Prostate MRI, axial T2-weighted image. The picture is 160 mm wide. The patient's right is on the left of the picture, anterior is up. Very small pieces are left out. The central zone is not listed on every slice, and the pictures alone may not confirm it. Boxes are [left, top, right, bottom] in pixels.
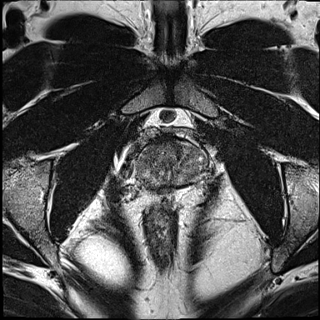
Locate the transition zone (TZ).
Box [157, 144, 182, 170].
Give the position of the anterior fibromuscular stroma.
Box [153, 138, 177, 143].
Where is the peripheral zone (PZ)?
Box [137, 145, 164, 187]; box [174, 140, 206, 184].